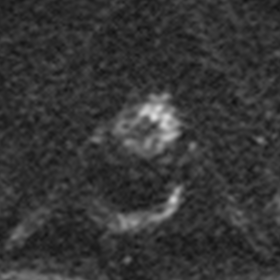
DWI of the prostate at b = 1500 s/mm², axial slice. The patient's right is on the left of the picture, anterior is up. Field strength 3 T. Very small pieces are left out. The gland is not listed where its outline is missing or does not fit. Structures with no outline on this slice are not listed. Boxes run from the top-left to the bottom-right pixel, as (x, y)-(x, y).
Findings: Prostate: box (105, 89)-(190, 161). The lesion is in the left side of the gland, at box (137, 99)-(185, 139). It takes up about 25% of the gland's cross-section. It is markedly hyperintense to the adjacent prostate tissue.